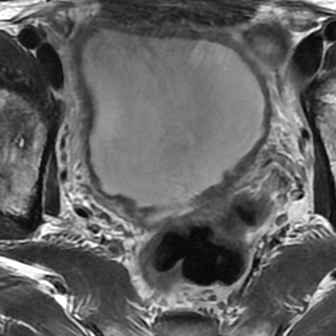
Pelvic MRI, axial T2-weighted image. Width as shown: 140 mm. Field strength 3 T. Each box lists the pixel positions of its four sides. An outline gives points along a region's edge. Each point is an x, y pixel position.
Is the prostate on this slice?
No. The slice is superior to the prostate base.